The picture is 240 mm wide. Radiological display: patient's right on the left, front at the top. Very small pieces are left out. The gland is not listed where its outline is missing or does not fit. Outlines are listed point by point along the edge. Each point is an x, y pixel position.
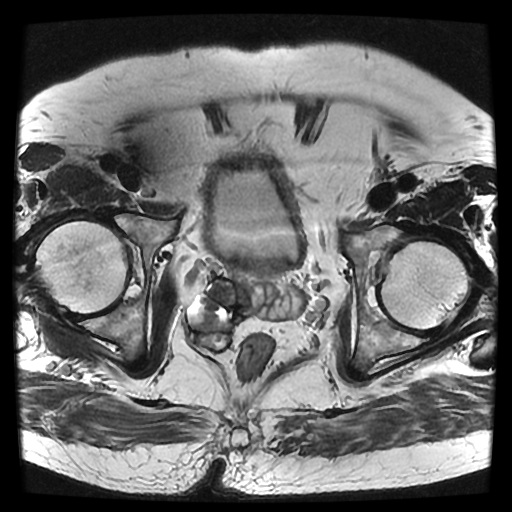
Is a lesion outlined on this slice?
Yes, one.
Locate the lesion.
Outline 218,271 242,282 254,301 255,314 239,325 229,325 203,297 206,279.
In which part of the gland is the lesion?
In the prostate region, right of the midline.
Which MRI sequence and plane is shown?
T2-weighted prostate MRI, transverse slice.